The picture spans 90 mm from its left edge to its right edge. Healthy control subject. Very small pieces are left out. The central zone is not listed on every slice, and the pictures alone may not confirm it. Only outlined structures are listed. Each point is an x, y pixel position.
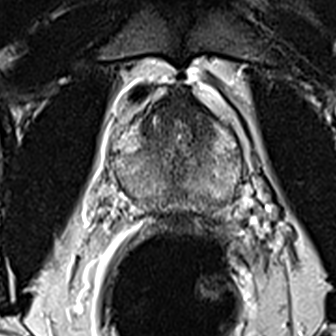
T2-weighted prostate MRI, transverse slice. Peripheral zone (PZ): right part (138, 172); left part (214, 178). Position of the transition zone: (177, 135). About 40% of the gland's area here is transition zone. The peripheral zone has higher T2 signal than the transition zone.